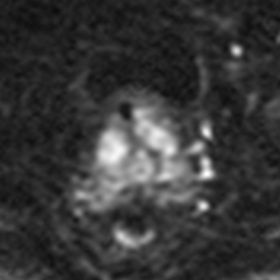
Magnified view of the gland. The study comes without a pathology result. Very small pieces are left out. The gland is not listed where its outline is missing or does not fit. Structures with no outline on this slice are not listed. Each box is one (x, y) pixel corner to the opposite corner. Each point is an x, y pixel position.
Findings: Axial diffusion-weighted MRI of the prostate (b = 2000 s/mm²). Prostate: box (72, 82) to (200, 218). The lesion lies in the right side of the gland: (113, 147). Relative to the tissue around it, it is hyperintense.